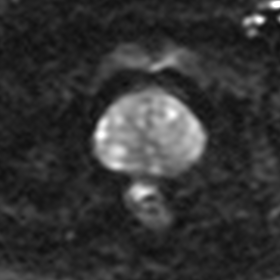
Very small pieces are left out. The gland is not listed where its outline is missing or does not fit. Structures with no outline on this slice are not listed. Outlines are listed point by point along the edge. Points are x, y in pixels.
- Axial diffusion-weighted MRI of the prostate (b = 2000 s/mm²).
- Position of the prostate: outline 148,78 185,92 205,111 212,124 205,156 181,174 105,174 97,169 83,144 90,112 116,89.
- No lesion is outlined on this slice.